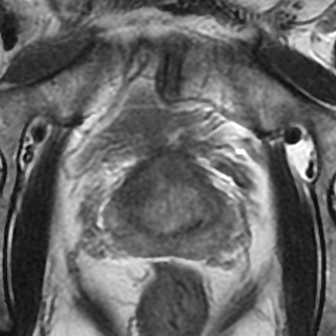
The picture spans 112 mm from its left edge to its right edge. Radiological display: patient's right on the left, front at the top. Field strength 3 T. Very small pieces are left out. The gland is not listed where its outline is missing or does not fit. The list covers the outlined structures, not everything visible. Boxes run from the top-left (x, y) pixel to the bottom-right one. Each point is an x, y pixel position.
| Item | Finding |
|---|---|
| Study | Axial T2W image from a prostate MRI |
| Prostate gland | box (94, 150) to (245, 262) |
| Central gland | (168, 195) |
| Periprostatic adipose tissue | (86, 157); (243, 151); on both sides of the gland; 1.0 times the gland's area |
| Lesion | none outlined |
| Central gland share | about 45% of the gland's area |